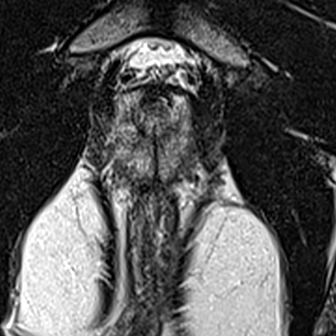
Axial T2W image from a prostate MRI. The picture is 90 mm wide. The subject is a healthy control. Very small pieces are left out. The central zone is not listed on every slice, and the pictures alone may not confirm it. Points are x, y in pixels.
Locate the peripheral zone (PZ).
(136, 160); (170, 156).
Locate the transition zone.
(156, 122).
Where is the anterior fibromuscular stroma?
(156, 94).